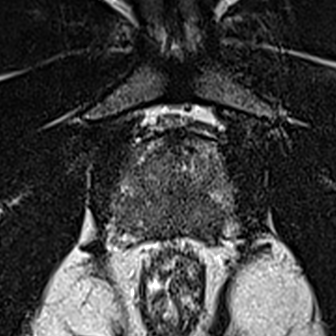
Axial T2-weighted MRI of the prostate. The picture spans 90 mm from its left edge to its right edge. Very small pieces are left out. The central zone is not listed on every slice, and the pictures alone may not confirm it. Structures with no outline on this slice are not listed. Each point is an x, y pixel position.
The peripheral zone lies on both sides: on the right at (136, 210); on the left at (208, 214). The transition zone (TZ) is at (175, 176). Anterior fibromuscular stroma (AFMS): (171, 142). On this slice the prostate is 31 mm wide and 26 mm front to back. About 40% of the gland's area here is transition zone.